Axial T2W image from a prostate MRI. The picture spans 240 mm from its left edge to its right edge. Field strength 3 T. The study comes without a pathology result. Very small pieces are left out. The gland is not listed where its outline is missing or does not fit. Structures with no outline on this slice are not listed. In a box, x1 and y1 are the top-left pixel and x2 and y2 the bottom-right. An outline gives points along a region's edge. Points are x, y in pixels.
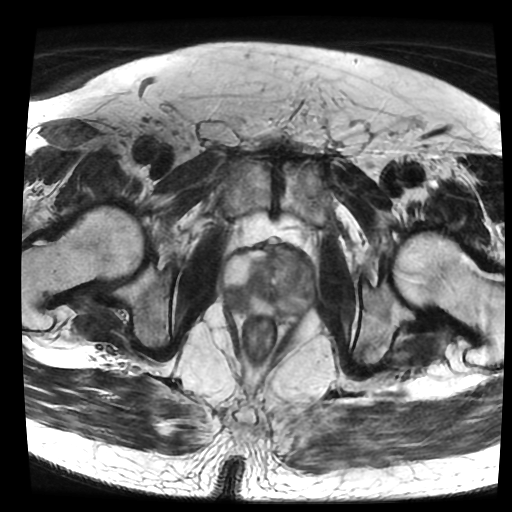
{"prostate": "box x1=217 y1=239 x2=317 y2=318", "central gland": "box x1=256 y1=242 x2=312 y2=301", "periprostatic fat": "outline 259,208 266,208 271,218 274,218 282,211 297,214 318,232 320,237 318,272 306,250 282,239 266,239 249,243 224,253 228,235 236,221 249,211; anterior to the gland; 10 mm thick in the anterior midline", "lesion": "right posterior peripheral zone; box x1=224 y1=269 x2=277 y2=313; 25 x 17 mm; hypointense to the adjacent tissue", "gland size": "47 x 37 mm (transverse x anteroposterior)"}